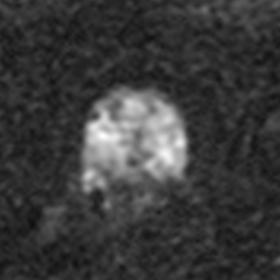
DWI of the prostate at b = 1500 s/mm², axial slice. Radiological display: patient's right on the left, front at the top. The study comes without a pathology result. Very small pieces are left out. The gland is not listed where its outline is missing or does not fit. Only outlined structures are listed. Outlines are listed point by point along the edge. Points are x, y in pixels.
Prostate: outline 111,87 156,90 182,103 196,117 196,171 180,188 128,192 119,198 95,198 85,191 78,121 88,101. Lesion 1 is in the left posterior gland, at outline 152,134 161,138 175,138 180,146 180,159 168,174 152,172. Relative to the tissue around it, it is hyperintense. Lesion 2 is in the right anterior gland, at outline 91,118 117,119 120,151 98,151 90,143. Relative to the tissue around it, it is hyperintense.